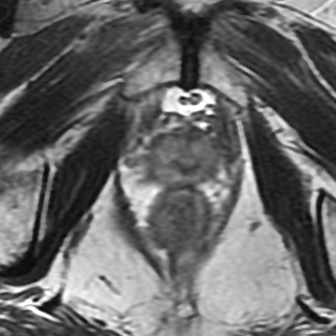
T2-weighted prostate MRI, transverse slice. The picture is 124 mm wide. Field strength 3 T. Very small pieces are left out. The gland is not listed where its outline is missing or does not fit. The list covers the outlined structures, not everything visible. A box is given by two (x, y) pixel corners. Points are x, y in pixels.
Findings: The prostate gland is at box (143, 123)-(221, 188). The periprostatic adipose tissue is at (175, 100). It is outlined anterior to the prostate. Its area is about 0.4 times that of the gland on this slice. This slice has no outlined lesion. On this slice the prostate is 29 mm wide and 24 mm front to back.